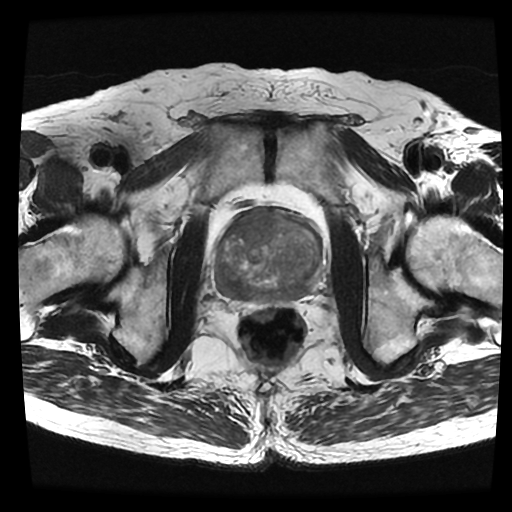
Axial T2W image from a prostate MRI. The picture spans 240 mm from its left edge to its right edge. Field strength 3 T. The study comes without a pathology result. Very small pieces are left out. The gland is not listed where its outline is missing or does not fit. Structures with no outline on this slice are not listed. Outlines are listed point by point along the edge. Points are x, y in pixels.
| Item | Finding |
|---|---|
| Level | mid-gland |
| Prostate | outline 263,202 292,206 321,229 329,262 315,296 250,308 217,295 212,266 219,235 232,215 |
| Central gland | outline 255,208 286,211 310,229 323,258 308,283 270,294 244,288 228,273 222,260 226,236 244,214 |
| Periprostatic adipose tissue | outline 270,181 306,185 317,195 332,232 333,279 330,290 325,293 329,280 328,256 320,230 315,224 291,207 264,203 244,209 225,226 214,256 213,277 216,292 216,298 213,298 204,289 203,269 203,257 213,206 227,191 239,184 265,184; anterior to and on both sides of the gland; 0.4 times the gland's area |
| Lesion 1 | right anterior central gland; outline 257,211 275,215 275,236 263,247 245,249 234,236 235,227; 21 x 16 mm; mildly hypointense to the adjacent tissue |
| Lesion 2 | right posterior peripheral zone; outline 218,264 224,264 242,285 253,289 256,292 255,297 248,301 238,301 221,294 216,284 216,268; 23 x 12 mm; hypointense to the adjacent tissue |
| Gland size | 54 x 49 mm (transverse x anteroposterior) |